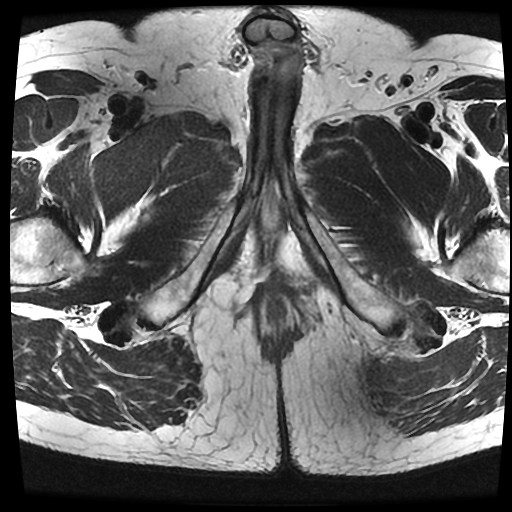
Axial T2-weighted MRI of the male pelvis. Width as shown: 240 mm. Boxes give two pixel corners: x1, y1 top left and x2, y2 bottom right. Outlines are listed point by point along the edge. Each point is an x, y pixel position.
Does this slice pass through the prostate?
This slice does not pass through the prostate. The slice is inferior to the prostate apex.